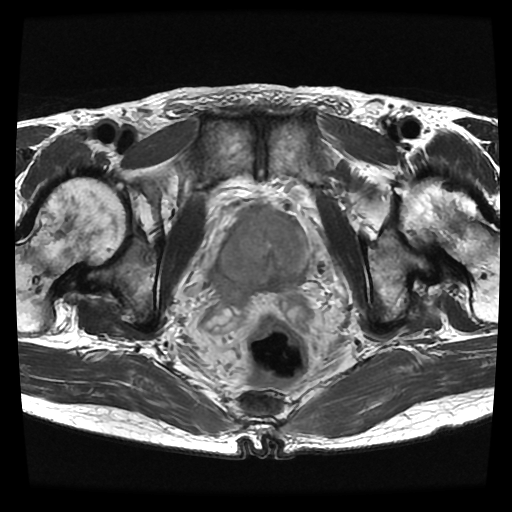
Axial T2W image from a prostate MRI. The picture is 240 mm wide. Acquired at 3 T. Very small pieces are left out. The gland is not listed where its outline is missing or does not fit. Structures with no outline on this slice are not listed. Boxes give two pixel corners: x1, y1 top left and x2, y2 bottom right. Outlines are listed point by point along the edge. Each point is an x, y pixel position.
- The slice passes through the prostate at the mid-gland.
- Prostate: box x1=204 y1=204 x2=314 y2=316.
- Central gland: box x1=224 y1=213 x2=309 y2=288.
- The periprostatic fat is at outline 238,172 253,173 259,180 287,174 312,188 330,246 353,296 337,299 312,283 317,261 316,244 304,218 292,208 285,209 263,200 242,209 230,219 200,286 209,303 183,332 177,332 171,326 170,306 180,283 203,249 209,193 218,181. It is outlined anterior to and on both sides of the prostate. Anterior midline fat thickness: 10 mm. Fat-to-gland area ratio on this slice: about 0.9.
- The lesion is in the right posterior peripheral zone, at box x1=208 y1=268 x2=254 y2=310. It measures 24 x 15 mm.
- The gland measures 52 mm transverse by 52 mm anteroposterior on this slice.